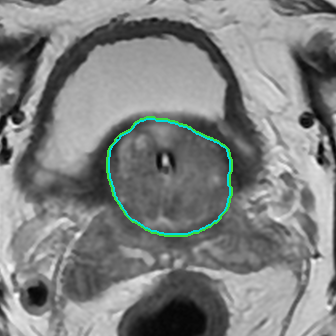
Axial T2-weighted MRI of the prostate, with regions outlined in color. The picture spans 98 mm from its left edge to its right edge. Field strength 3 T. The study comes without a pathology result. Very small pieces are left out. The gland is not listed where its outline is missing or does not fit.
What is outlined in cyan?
The central gland.
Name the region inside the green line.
The prostate gland.
The slice passes through the prostate at the base. On this slice the prostate is 36 mm wide and 34 mm front to back.